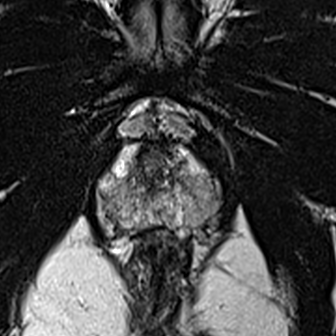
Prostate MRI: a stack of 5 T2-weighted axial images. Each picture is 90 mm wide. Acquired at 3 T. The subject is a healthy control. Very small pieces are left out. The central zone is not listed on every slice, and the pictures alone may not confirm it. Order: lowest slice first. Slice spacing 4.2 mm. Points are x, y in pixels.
Picture 1. Anterior fibromuscular stroma: (143, 139).
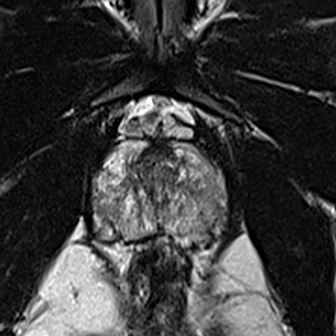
Picture 2. Anterior fibromuscular stroma: (160, 145).
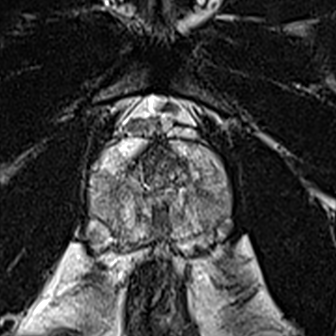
Picture 3. Anterior fibromuscular stroma: (167, 142).
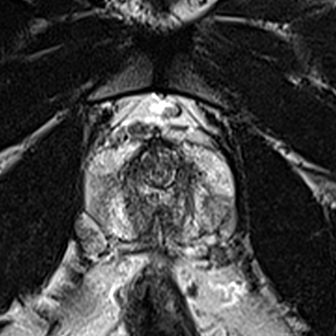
Picture 4. Position of the anterior fibromuscular stroma: (152, 142).
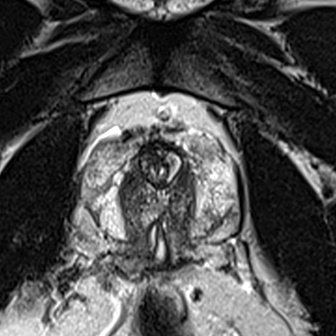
Picture 5. Peripheral zone: right part (100, 191); left part (212, 176).
At its widest (picture 5) the gland measures 43 mm transverse by 31 mm anteroposterior. The transition zone accounts for about 30% of the outlined gland volume.